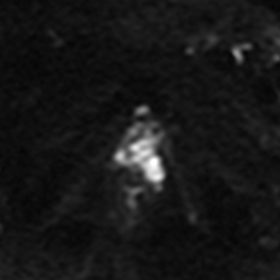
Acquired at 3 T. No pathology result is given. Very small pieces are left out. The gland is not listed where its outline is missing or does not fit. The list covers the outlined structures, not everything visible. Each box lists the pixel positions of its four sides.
Findings: DWI of the prostate at b = 1500 s/mm², axial slice. The prostate gland is at box left=108, top=109, right=176, bottom=200. The lesion lies in the left side of the gland, crossing the midline: box left=126, top=138, right=165, bottom=190. It occupies about 35% of the gland on this slice. Relative to the tissue around it, it is markedly hyperintense.